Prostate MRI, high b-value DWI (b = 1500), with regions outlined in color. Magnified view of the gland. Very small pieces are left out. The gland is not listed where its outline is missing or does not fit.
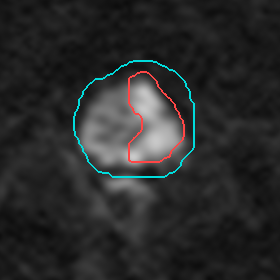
- Cyan: the prostate gland.
- Outlined in red: a lesion in the left side of the gland.
The lesion is hyperintense to the adjacent prostate tissue.